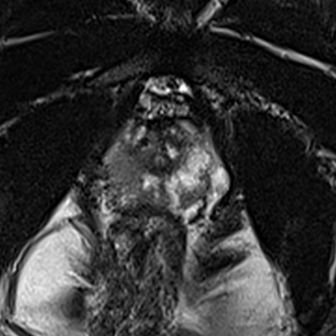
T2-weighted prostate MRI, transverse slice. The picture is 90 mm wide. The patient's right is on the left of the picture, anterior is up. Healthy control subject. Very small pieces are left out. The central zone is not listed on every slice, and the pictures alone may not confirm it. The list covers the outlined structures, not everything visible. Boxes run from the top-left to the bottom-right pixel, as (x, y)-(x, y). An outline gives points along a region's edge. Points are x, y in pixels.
Position of the peripheral zone (PZ): outline (185, 125) (197, 127) (214, 150) (207, 188) (192, 201) (179, 203) (168, 187) (150, 185) (139, 190) (128, 203) (114, 203) (104, 186) (104, 166) (110, 147) (119, 136) (130, 127) (139, 127) (137, 153) (141, 163) (154, 175) (177, 175) (184, 172) (193, 159) (193, 137) (182, 130). Transition zone (TZ): box (137, 129)-(193, 175). The anterior fibromuscular stroma (AFMS) is at box (145, 117)-(178, 127). The peripheral zone is hyperintense to the transition zone.